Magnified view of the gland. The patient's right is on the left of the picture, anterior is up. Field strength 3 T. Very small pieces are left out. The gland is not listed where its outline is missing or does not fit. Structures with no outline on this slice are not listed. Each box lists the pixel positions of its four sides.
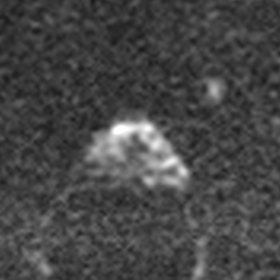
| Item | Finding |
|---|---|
| Study | Axial diffusion-weighted MRI of the prostate (b = 1500 s/mm²) |
| Prostate | box left=75, top=102, right=209, bottom=216 |
| Lesion | left side of the gland; box left=136, top=134, right=196, bottom=201; about 30% of the gland's cross-section; hyperintense to the adjacent tissue |